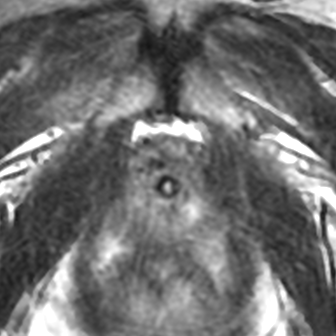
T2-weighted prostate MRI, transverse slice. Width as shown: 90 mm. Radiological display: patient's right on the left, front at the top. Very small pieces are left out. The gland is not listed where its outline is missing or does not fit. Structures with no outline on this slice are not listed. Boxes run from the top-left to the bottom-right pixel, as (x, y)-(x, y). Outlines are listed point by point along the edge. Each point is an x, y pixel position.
This slice is at the apex. Prostate: box (110, 140)-(234, 252). Position of the periprostatic adipose tissue: outline (172, 116) (190, 116) (201, 121) (208, 143) (193, 144) (180, 140) (151, 140) (139, 144) (128, 142) (129, 129) (136, 118). It lies anterior to the gland. This slice has no outlined lesion.